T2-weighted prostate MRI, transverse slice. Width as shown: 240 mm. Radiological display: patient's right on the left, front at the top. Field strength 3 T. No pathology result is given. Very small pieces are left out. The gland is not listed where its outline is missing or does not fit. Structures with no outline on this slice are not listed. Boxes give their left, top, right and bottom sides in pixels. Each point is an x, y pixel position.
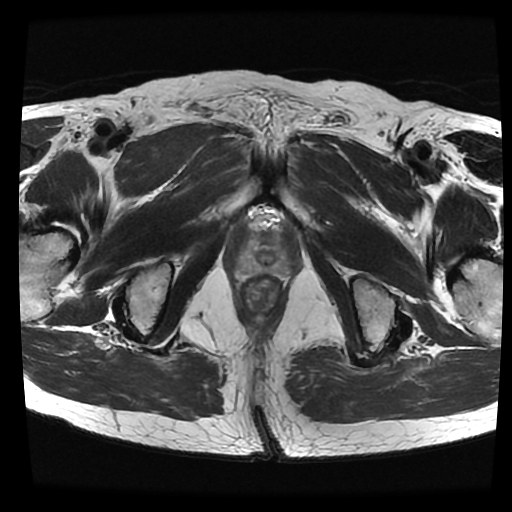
- Level: apex.
- Position of the prostate: box left=236, top=221, right=293, bottom=278.
- Central gland: (266, 247).
- Periprostatic adipose tissue: (262, 210). It is outlined anterior to the prostate. In the midline the fat in front of the gland is 9 mm thick.
- This slice has no outlined lesion.
- On this slice the prostate is 27 mm wide and 27 mm front to back.
- About 35% of the gland's area here is central gland.